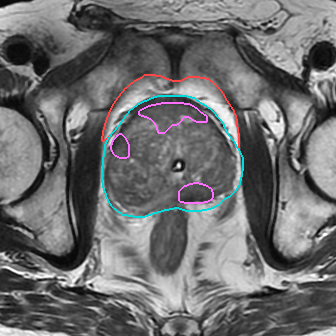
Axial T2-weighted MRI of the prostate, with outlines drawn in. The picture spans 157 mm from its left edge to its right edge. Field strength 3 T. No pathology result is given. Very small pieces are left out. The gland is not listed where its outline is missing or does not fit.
Red: the periprostatic fat. The cyan line outlines the prostate. Magenta: a lesion in the anterior gland on both sides of the midline, a lesion in the left posterior gland and a lesion in the right anterior gland.
This slice is at the mid-gland. On this slice the prostate is 65 mm wide and 56 mm front to back.